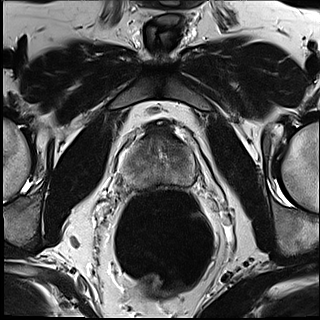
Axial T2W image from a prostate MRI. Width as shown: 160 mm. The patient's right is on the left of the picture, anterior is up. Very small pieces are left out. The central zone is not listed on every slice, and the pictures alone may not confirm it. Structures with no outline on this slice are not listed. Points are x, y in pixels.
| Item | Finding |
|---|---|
| Peripheral zone | right (134, 173); left (185, 173) |
| Transition zone (TZ) | (160, 154) |
| Central zone | (161, 177) |
| Anterior fibromuscular stroma | (152, 133) |
| Peripheral zone signal | hyperintense to the transition zone |